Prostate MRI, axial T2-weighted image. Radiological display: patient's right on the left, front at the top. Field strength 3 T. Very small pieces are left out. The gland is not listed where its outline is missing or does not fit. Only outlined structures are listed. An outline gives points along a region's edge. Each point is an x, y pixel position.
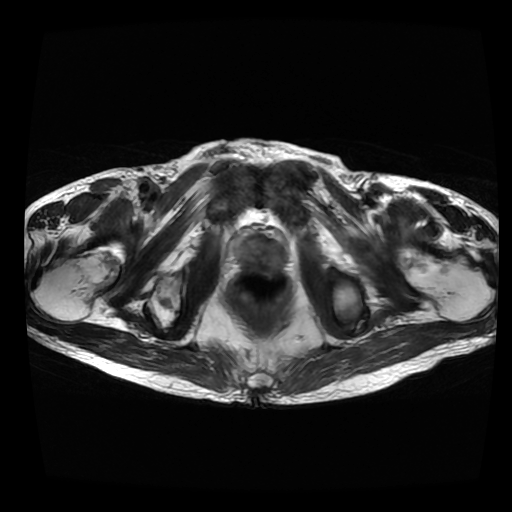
The prostate is at outline 250,232 268,232 285,243 292,258 287,273 270,274 236,262 233,243. Periprostatic adipose tissue: outline 245,206 264,206 278,219 299,233 301,268 300,280 297,285 292,284 293,262 289,243 283,237 265,227 244,228 236,236 232,251 234,276 226,285 222,283 214,263 216,245 223,225 232,221 237,212. It lies anterior to and on both sides of the gland. The lesion (left side of the gland): outline 272,241 277,241 286,251 287,266 282,271 270,271 260,267 263,249. It occupies about 35% of the gland on this slice.